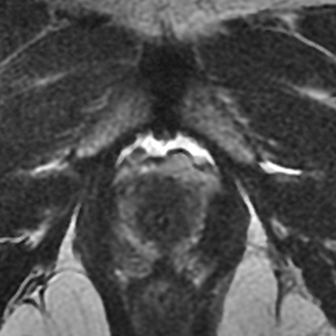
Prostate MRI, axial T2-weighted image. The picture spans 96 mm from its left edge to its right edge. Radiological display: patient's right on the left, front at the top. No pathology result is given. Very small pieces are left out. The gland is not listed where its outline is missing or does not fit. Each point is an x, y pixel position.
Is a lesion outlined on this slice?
Yes, one.
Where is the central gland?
(165, 227).
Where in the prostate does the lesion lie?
In the left anterior gland.
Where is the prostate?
(161, 206).
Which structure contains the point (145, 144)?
The periprostatic fat.
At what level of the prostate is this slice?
Apex.
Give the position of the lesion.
(182, 188).